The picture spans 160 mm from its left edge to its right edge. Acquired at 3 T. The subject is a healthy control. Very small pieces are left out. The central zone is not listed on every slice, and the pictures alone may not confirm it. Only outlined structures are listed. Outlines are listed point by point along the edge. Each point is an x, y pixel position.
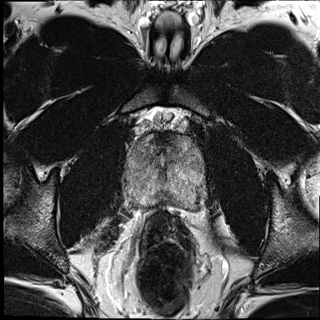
Prostate MRI, axial T2-weighted image. The peripheral zone (PZ) lies on both sides: on the right at outline (152, 133) (151, 143) (144, 154) (145, 167) (163, 186) (144, 208) (129, 196) (128, 163) (135, 144); on the left at outline (177, 134) (193, 141) (202, 159) (206, 196) (198, 212) (185, 207) (178, 194) (168, 187) (169, 180) (178, 177) (185, 162) (183, 151) (176, 145). Transition zone: outline (150, 143) (159, 147) (176, 145) (181, 149) (184, 163) (178, 177) (161, 182) (148, 173) (145, 160). Anterior fibromuscular stroma: outline (159, 133) (174, 133) (174, 141) (170, 145) (158, 145) (153, 139). The gland measures 39 mm transverse by 39 mm anteroposterior on this slice.